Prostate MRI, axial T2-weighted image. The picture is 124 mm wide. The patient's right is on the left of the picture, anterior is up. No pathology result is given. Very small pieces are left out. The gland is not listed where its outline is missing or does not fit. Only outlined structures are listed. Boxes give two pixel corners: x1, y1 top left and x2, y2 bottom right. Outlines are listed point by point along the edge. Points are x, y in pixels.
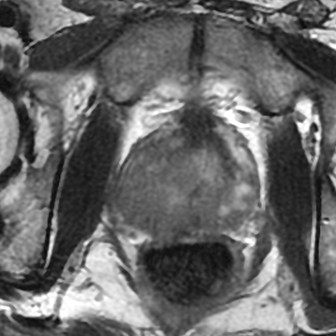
- The slice passes through the prostate at the mid-gland.
- Prostate: box x1=110 y1=103 x2=259 y2=242.
- Position of the periprostatic fat: (222, 89). It is outlined anterior to and on both sides of the prostate, more on the left.
- The lesion lies in the right side of the gland, crossing the midline: outline 161,136 171,145 162,174 164,194 173,201 222,204 223,233 156,238 123,220 115,205 120,171 139,145. Size on this slice: 44 x 31 mm. It takes up about 35% of the gland's cross-section.